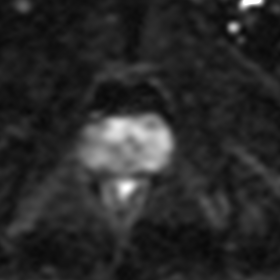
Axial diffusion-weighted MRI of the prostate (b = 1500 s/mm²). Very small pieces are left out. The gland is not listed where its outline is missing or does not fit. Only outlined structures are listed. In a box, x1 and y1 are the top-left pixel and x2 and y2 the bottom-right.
Findings: Prostate gland: box x1=63 y1=107 x2=178 y2=175. This slice has no outlined lesion.